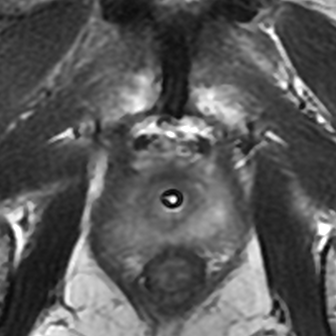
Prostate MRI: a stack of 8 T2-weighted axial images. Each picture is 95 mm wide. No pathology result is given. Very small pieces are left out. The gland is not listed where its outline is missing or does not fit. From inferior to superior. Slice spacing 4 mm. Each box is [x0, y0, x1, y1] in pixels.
Picture 1, apex. Position of the prostate: box [95, 148, 254, 277].
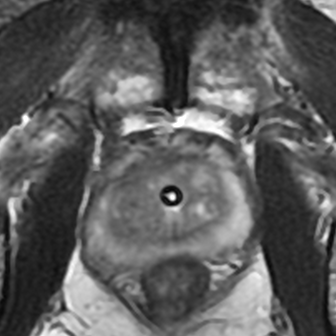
Picture 2, apex. Position of the prostate: box [80, 136, 259, 284].
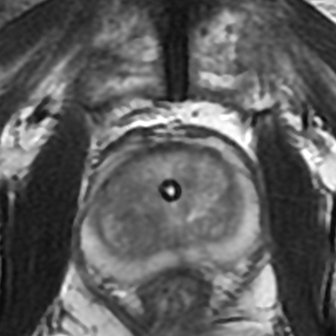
Picture 3, mid-gland. Position of the prostate: box [77, 134, 269, 289].
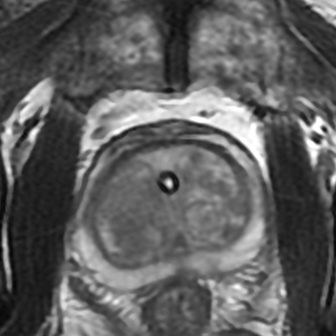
Picture 4, mid-gland. The prostate is at box [72, 133, 269, 290]. Lesion 1 (right central gland): box [98, 158, 158, 234].
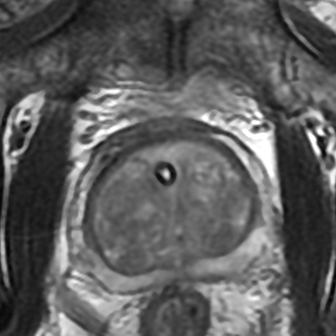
Picture 5, mid-gland. The prostate is at box [70, 121, 281, 292].
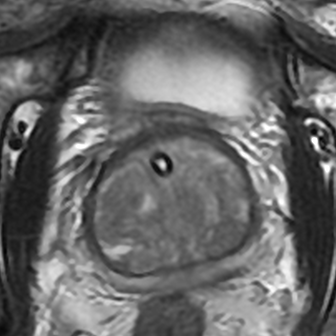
Picture 6, mid-gland. The prostate is at box [80, 123, 269, 297]. Lesion 2 (right central gland): box [101, 171, 145, 249].
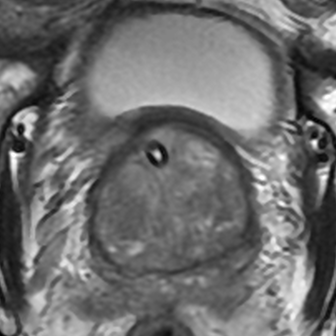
Picture 7, base. Prostate: box [82, 116, 262, 289]. Lesion 2 lies in the right posterior central gland: box [113, 196, 153, 241].
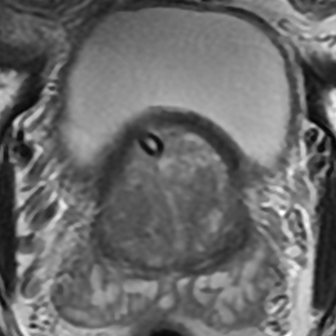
Picture 8, base. Position of the prostate: box [91, 114, 252, 275]. Lesion 2 (right posterior central gland): box [101, 184, 163, 242].
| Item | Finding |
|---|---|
| Gland | 60 x 48 x 32 mm (transverse x anteroposterior x craniocaudal), about 59 mL |
| Lesion 1 | right central gland, mid-gland; picture 4 (23 x 16 mm), about 1.1 mL |
| Lesion 2 | right central gland, mid-gland to base; pictures 6 to 8, largest on picture 8 (18 x 16 mm), about 2.2 mL |